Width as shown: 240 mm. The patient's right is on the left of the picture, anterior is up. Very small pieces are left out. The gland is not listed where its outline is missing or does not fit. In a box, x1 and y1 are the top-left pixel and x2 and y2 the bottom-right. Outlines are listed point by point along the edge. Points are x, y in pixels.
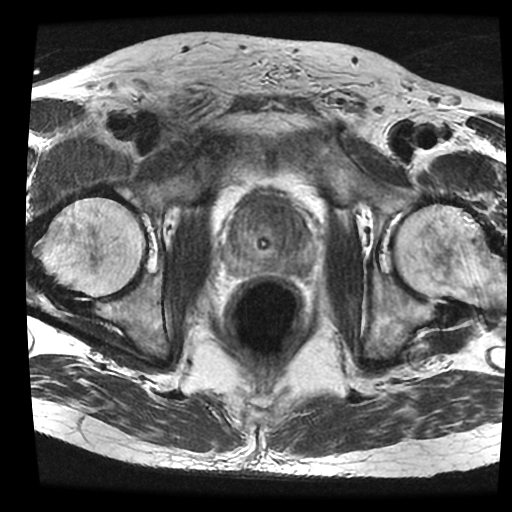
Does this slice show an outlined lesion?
Yes, two separate areas.
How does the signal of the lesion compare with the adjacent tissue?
Mildly hypointense.
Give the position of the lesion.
Box x1=266 y1=201 x2=312 y2=254; box x1=283 y1=257 x2=309 y2=277.
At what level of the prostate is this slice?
Mid-gland.
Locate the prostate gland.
Box x1=220 y1=187 x2=326 y2=283.
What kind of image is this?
Axial T2W image from a prostate MRI.
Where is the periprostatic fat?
Outline 238,169 258,169 269,174 285,170 308,173 330,206 329,229 322,218 299,195 273,183 260,185 246,192 227,211 220,228 210,239 209,218 212,206 224,181.